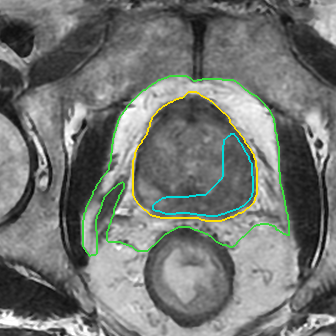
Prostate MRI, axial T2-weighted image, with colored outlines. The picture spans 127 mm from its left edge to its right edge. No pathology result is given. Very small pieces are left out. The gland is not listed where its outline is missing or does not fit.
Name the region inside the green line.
The periprostatic adipose tissue.
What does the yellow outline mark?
The prostate gland.
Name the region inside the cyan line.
A lesion in the left posterior gland, crossing the midline.
Level: mid-gland. Relative to the tissue around it, the lesion is mildly hypointense.